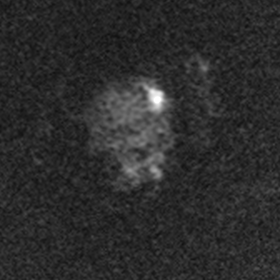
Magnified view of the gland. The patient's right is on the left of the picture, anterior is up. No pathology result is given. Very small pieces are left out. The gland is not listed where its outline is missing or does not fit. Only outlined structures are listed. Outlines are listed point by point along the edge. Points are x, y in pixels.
DWI of the prostate at b = 1500 s/mm², axial slice. The prostate is at outline 119,70 142,70 158,74 168,82 173,99 175,158 170,165 168,180 139,197 129,197 113,185 110,159 95,155 88,145 88,104 103,81. The lesion is in the left anterior gland, at outline 139,82 145,82 153,87 163,87 166,90 168,102 163,107 162,112 158,117 150,117 142,110 142,97 138,84. It is markedly hyperintense to the adjacent prostate tissue.